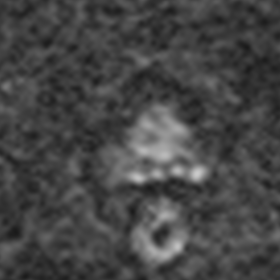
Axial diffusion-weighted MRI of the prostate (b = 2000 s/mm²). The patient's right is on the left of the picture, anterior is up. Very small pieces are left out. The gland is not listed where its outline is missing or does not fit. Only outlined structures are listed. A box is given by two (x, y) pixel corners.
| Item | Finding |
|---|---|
| Prostate | box (86, 95)-(217, 206) |
| Lesion | none outlined |